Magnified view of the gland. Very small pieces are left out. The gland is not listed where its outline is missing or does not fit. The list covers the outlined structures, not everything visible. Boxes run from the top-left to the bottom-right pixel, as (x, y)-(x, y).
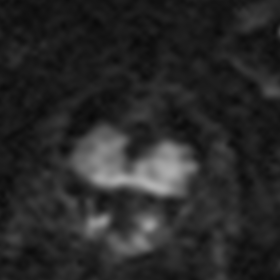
- Axial diffusion-weighted MRI of the prostate (b = 1500 s/mm²).
- Prostate: box (65, 111)-(205, 203).
- This slice has no outlined lesion.